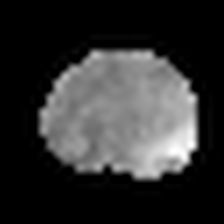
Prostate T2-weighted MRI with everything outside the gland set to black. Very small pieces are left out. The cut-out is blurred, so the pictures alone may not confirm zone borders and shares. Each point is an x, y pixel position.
Picture 1. The peripheral zone is at (71, 149).
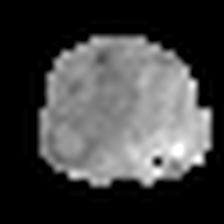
Picture 2. The peripheral zone is at (57, 154).
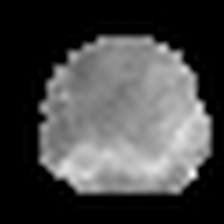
Picture 3. Peripheral zone: (160, 179).
- About 75% of the outlined gland is central gland.
- The peripheral zone accounts for about 25% of the outlined gland volume.